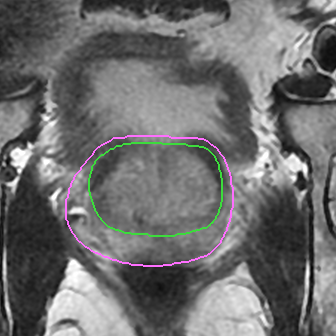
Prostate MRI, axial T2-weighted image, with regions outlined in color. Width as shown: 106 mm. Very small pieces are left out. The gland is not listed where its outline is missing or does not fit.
- The green line outlines the central gland.
- The magenta line outlines the prostate gland.
Level: base.